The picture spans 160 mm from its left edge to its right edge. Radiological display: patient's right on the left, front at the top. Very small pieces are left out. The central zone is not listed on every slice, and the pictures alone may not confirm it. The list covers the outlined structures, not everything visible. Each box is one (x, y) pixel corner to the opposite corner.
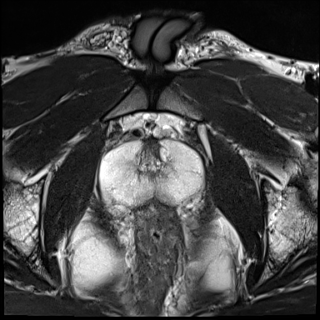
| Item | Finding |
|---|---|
| Study | Axial T2W image from a prostate MRI |
| Peripheral zone | right box (100, 140) to (148, 205); left box (159, 139) to (203, 204) |
| Transition zone | box (136, 147) to (170, 178) |
| Anterior fibromuscular stroma | box (142, 138) to (160, 148) |
| Gland size | 51 x 35 mm (transverse x anteroposterior) |
| Transition zone share | about 15% of the gland's area |
| Peripheral zone signal | hyperintense to the transition zone |